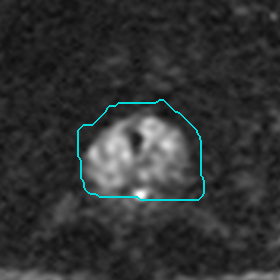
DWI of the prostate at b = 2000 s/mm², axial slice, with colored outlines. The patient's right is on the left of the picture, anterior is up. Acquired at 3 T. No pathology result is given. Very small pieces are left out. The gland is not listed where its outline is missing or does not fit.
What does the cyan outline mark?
The prostate.